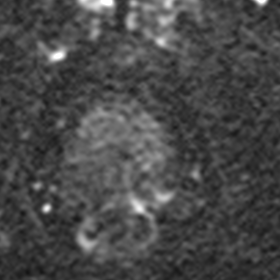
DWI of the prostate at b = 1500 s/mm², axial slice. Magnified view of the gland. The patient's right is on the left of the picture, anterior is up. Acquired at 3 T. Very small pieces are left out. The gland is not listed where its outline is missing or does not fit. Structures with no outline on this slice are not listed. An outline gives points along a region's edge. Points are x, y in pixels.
- Prostate: outline 98,91 133,91 143,96 166,116 177,135 174,189 159,206 96,214 68,214 57,206 53,193 56,169 70,141 76,113 81,103.
- No lesion is outlined on this slice.